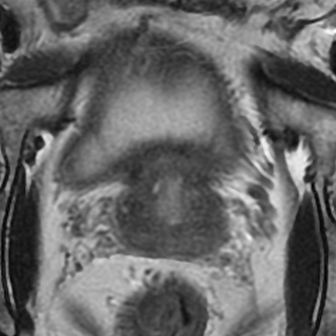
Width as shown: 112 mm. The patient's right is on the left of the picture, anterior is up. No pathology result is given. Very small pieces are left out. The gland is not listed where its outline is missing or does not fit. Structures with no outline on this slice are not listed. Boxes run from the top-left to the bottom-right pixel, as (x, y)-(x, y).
Axial T2W image from a prostate MRI. This slice is at the base. Prostate gland: box (111, 154)-(234, 261). No lesion is outlined on this slice. On this slice the prostate is 41 mm wide and 36 mm front to back.